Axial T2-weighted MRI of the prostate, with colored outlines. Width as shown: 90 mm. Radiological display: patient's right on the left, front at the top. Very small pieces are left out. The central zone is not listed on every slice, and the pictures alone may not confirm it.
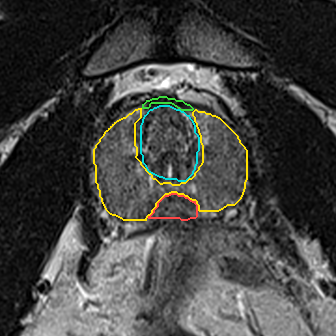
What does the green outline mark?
The anterior fibromuscular stroma.
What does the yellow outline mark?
The peripheral zone.
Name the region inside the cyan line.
The transition zone.